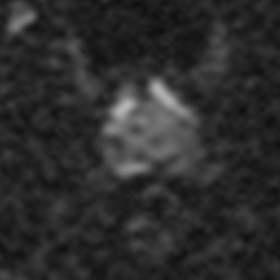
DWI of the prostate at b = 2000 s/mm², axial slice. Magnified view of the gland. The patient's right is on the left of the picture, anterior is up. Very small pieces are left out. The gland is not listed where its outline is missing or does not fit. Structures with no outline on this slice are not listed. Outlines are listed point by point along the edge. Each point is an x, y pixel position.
Findings: Position of the prostate gland: outline (127, 72) (172, 72) (203, 94) (217, 139) (212, 189) (167, 190) (111, 177) (91, 158) (90, 122) (100, 90). The lesion (anterior gland on both sides of the midline): outline (145, 81) (167, 85) (181, 94) (195, 108) (195, 131) (180, 133) (145, 109) (128, 137) (118, 142) (101, 141) (99, 111) (105, 98) (119, 85). It takes up about 30% of the gland's cross-section. Relative to the tissue around it, it is hyperintense.